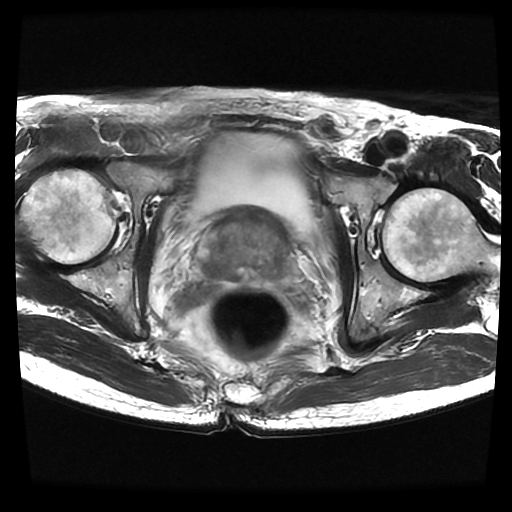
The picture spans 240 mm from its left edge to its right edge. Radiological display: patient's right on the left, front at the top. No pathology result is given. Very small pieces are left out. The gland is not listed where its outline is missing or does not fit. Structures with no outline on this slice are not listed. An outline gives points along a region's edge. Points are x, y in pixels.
Prostate MRI, axial T2-weighted image. Level: base. Prostate: outline 244,205 277,218 286,227 299,255 299,278 286,287 251,284 219,293 198,288 185,272 190,241 221,216. The periprostatic adipose tissue appears in 2 pieces: outline 170,212 199,230 190,235 182,252 181,267 186,287 170,299 161,320 157,320 148,295 147,250 155,230; outline 330,223 335,223 333,244 341,277 341,299 335,310 319,318 316,287 304,276 300,241 309,241. It is outlined on both sides of the prostate. The lesion (right posterior gland): outline 228,233 251,249 251,262 239,269 245,273 241,283 213,286 198,276 197,266 207,258 208,244. It measures 28 x 23 mm. It takes up about 25% of the gland's cross-section. Relative to the tissue around it, it is mildly hypointense. The gland measures 53 mm transverse by 40 mm anteroposterior on this slice.